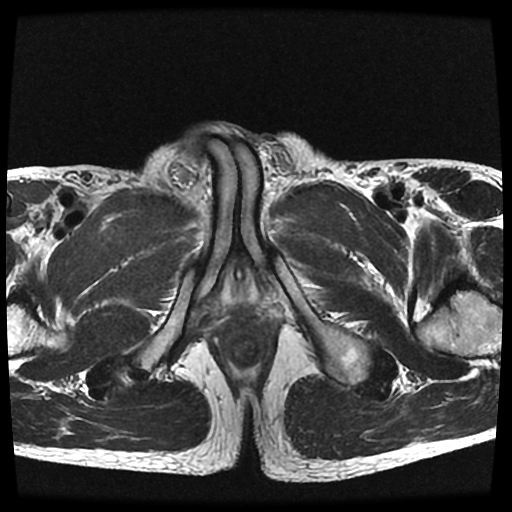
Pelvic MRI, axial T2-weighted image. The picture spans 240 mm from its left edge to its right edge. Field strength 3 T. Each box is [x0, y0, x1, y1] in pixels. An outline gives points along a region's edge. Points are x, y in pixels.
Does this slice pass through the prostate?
No. The slice lies below the apex of the gland.